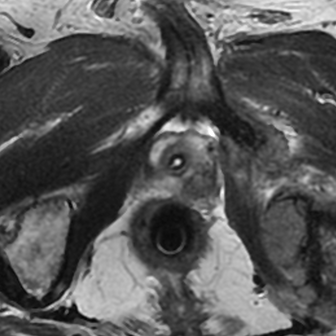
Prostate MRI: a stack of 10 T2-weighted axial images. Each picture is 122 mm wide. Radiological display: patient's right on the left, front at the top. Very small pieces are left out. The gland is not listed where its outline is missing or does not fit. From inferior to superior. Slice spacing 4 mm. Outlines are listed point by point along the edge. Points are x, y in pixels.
Picture 1, apex. Prostate gland: outline 174,135 194,138 208,157 185,179 158,176 145,162 154,142.
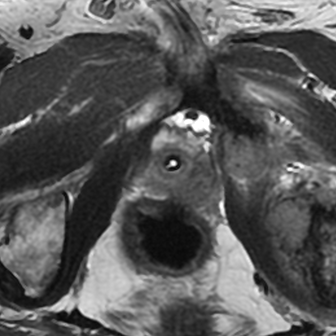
Picture 2, apex. Prostate gland: outline 159,147 197,151 214,167 220,196 220,215 214,223 207,224 173,200 149,195 140,187 136,168 147,153. The lesion (left side of the gland): outline 187,156 198,157 210,170 215,192 213,215 205,215 191,204 179,201 170,192 170,183 189,165.
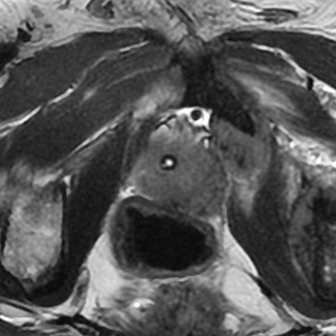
Picture 3, apex. Prostate gland: outline 167,132 198,136 216,158 224,193 214,217 167,209 136,189 148,141. The lesion (left side of the gland, crossing the midline): outline 185,142 198,144 206,151 220,179 216,210 211,214 196,210 189,199 189,205 170,205 153,192 159,190 178,198 186,197 166,187 166,178 177,168.
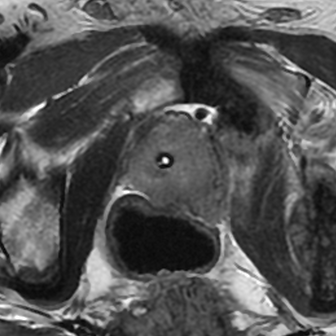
Picture 4, mid-gland. The prostate gland is at outline 181,116 206,130 227,165 228,198 220,220 121,184 143,132 162,118. The lesion (left side of the gland): outline 181,120 208,142 224,174 223,204 213,216 152,186 175,164 169,143.
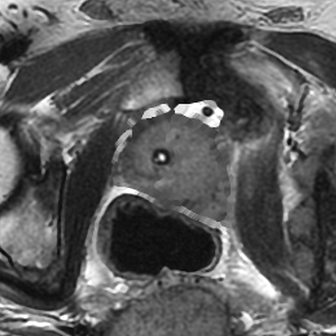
Picture 5, mid-gland. The prostate gland is at outline 169,111 202,120 218,137 232,183 233,231 114,186 110,168 130,131. The lesion is in the left side of the gland, at outline 171,116 193,122 213,140 220,154 227,196 224,222 196,213 153,188 175,161 165,142.
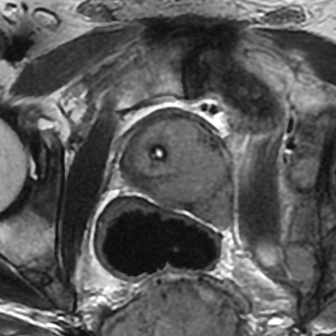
Picture 6, mid-gland. The prostate gland is at outline 162,111 185,112 228,147 235,176 230,233 116,177 129,135. The lesion is in the left side of the gland, crossing the midline, at outline 178,118 210,138 224,157 230,172 226,227 151,186 152,179 166,173 169,167 161,130.
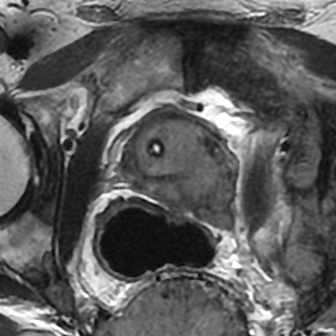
Picture 7, mid-gland. The prostate gland is at outline 165,107 207,122 232,153 236,201 229,233 130,191 117,175 128,143. The lesion (left side of the gland): outline 197,132 205,139 214,139 232,159 229,227 217,226 161,191 165,180 185,169.
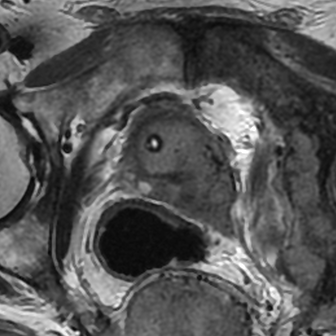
Picture 8, base. The prostate gland is at outline 152,109 185,112 210,124 229,148 239,183 233,249 149,206 125,182 123,143. The lesion is in the left side of the gland, crossing the midline, at outline 203,133 210,133 219,146 234,184 235,233 229,241 184,210 148,194 153,179 170,170.
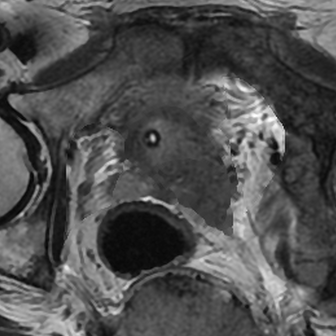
Picture 9, base. Prostate gland: outline 161,105 186,110 223,157 238,188 233,236 215,232 162,195 127,161 127,126. The lesion lies in the prostate region, mostly left of the midline: outline 176,158 195,158 228,177 232,191 227,214 228,230 219,230 212,221 175,196 155,174 162,162.
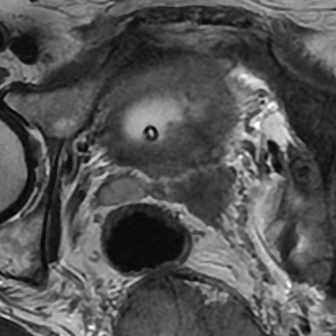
Picture 10. The lesion is in the prostate region, left of the midline, in 2 parts on this slice, at outline 206,166 226,167 238,180 236,206 220,226 205,226 163,193 169,180; outline 176,122 202,132 214,143 213,156 202,166 182,163 170,148 167,131.
The gland measures 42 x 50 x 40 mm (transverse x anteroposterior x craniocaudal), with an outlined volume of about 37 mL. The lesion is in the left side of the gland, on pictures 2 to 10, about 18 mL; mildly hypointense to the adjacent tissue on picture 8.